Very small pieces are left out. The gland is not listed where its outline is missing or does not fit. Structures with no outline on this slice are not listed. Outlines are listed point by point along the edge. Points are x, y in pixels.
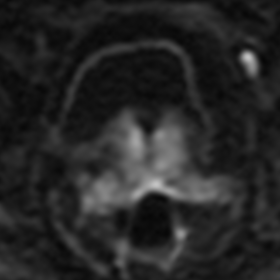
DWI of the prostate at b = 1500 s/mm², axial slice. Position of the prostate gland: outline (143, 111) (179, 111) (190, 119) (214, 182) (213, 202) (127, 193) (106, 196) (98, 188) (105, 128) (120, 114). No lesion is outlined on this slice.